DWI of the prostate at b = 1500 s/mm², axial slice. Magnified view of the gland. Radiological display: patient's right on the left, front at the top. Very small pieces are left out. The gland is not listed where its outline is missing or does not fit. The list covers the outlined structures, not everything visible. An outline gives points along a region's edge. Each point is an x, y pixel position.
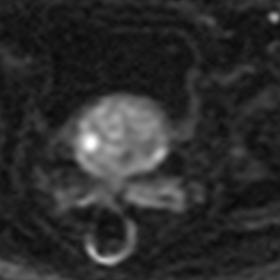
Prostate gland: outline 112,90 145,96 161,106 171,122 175,135 171,159 148,182 96,185 81,179 70,162 66,132 73,113 90,96. The lesion is in the right side of the gland, at outline 83,125 97,125 104,132 108,148 101,159 89,160 76,152 73,135. It is hyperintense to the adjacent prostate tissue.